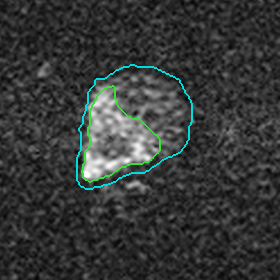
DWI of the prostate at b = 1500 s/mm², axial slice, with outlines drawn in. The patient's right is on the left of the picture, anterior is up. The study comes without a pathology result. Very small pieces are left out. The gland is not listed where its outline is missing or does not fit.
{"cyan": "prostate", "green": "a lesion in the right side of the gland, crossing the midline"}